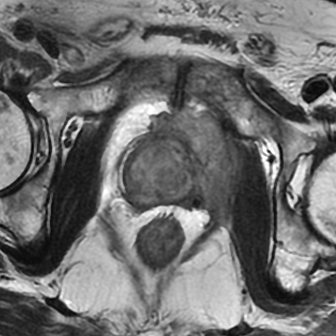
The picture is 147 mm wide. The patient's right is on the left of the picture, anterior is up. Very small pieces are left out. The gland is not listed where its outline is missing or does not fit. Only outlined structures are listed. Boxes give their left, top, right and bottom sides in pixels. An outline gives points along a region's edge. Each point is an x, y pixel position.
- Axial T2-weighted MRI of the prostate.
- This slice is at the mid-gland.
- Prostate: box left=120, top=109, right=230, bottom=216.
- Position of the periprostatic adipose tissue: outline (146, 99) (165, 100) (171, 109) (154, 118) (127, 144) (121, 162) (120, 202) (113, 213) (99, 215) (95, 207) (95, 176) (108, 129) (125, 107). It lies to the right of the gland.
- The lesion is in the left side of the gland, at box left=167, top=112, right=227, bottom=209. It measures 45 x 21 mm. It takes up about 35% of the gland's cross-section.